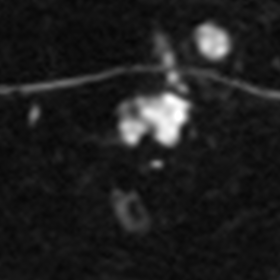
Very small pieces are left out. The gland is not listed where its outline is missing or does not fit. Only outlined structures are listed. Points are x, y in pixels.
{"study": "DWI of the prostate at b = 2000 s/mm², axial slice", "lesion": "prostate region, mostly left of the midline; (164, 113)"}